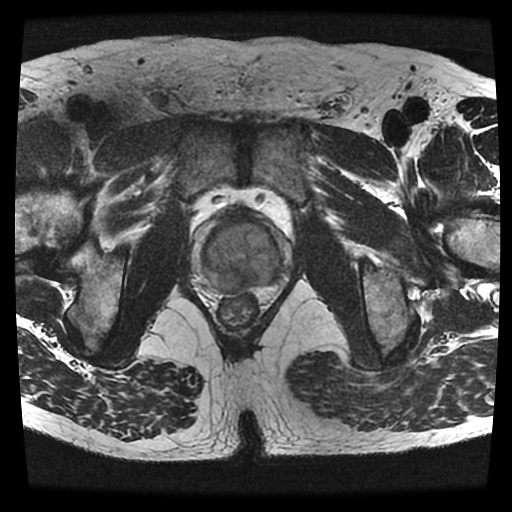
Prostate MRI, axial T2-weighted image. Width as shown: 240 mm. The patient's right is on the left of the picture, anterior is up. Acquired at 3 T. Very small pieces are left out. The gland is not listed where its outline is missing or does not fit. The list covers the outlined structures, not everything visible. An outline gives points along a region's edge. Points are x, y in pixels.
This slice is at the mid-gland. Position of the prostate gland: outline (232, 206) (266, 213) (294, 248) (291, 276) (279, 291) (209, 299) (192, 282) (188, 262) (194, 231) (211, 215). Position of the periprostatic fat: outline (224, 184) (233, 189) (259, 186) (277, 191) (289, 204) (296, 229) (295, 240) (287, 239) (265, 213) (247, 206) (233, 206) (217, 212) (199, 226) (187, 239) (188, 215) (198, 195) (208, 188). It is outlined anterior to and on both sides of the prostate. In the midline the fat in front of the gland is 8 mm thick. The lesion (left side of the gland, crossing the midline): outline (258, 224) (269, 228) (280, 242) (279, 273) (264, 287) (219, 290) (222, 275) (240, 268) (246, 255) (244, 234). Size on this slice: 36 x 22 mm. It occupies about 30% of the gland on this slice.